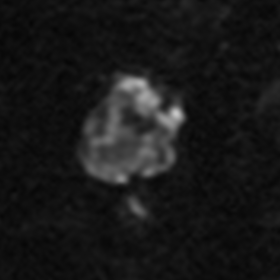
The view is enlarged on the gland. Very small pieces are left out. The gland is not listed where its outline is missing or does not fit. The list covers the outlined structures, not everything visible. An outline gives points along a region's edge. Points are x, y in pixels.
DWI of the prostate at b = 2000 s/mm², axial slice. The prostate gland is at outline (110, 62) (143, 62) (175, 75) (198, 101) (201, 125) (195, 140) (172, 173) (149, 186) (113, 186) (77, 149) (77, 112). The lesion is in the anterior gland on both sides of the midline, in 2 parts on this slice, at outline (113, 75) (143, 75) (156, 88) (147, 112) (140, 116) (129, 113) (124, 95) (112, 85); outline (161, 107) (187, 113) (189, 117) (188, 125) (183, 129) (168, 129) (158, 125) (157, 111). Relative to the tissue around it, it is markedly hyperintense.